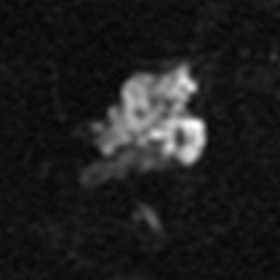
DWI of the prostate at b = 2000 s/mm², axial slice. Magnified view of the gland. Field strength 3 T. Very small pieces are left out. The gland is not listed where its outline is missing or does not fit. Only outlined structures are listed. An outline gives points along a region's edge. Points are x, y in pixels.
The lesion lies in the prostate region, left of the midline, in 2 parts on this slice: outline 170,109 203,116 209,123 205,156 177,171 165,164 172,140 163,119; outline 174,59 184,59 195,73 198,86 194,93 178,94 173,90 169,67.